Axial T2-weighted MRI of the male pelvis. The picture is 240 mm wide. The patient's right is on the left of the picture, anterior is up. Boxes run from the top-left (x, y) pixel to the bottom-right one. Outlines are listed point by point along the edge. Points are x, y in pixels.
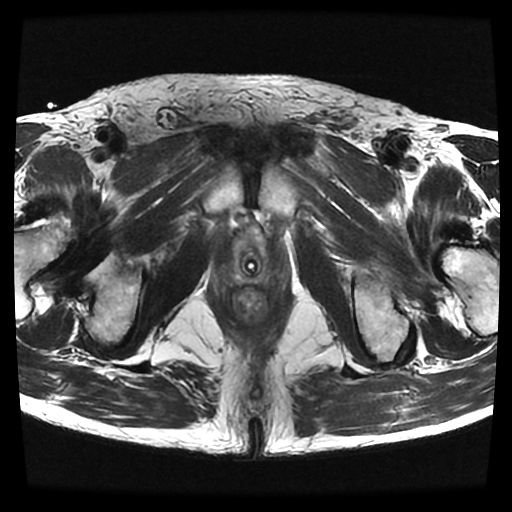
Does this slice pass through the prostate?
Yes.
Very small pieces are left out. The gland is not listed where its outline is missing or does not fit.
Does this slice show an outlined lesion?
No.
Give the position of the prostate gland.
Outline 249,220 264,227 277,251 277,281 262,288 231,288 221,278 222,254 231,231.
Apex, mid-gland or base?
Apex.
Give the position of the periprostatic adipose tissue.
Outline 241,201 272,211 274,215 273,228 266,229 258,223 250,220 230,227 227,221 228,208 232,204.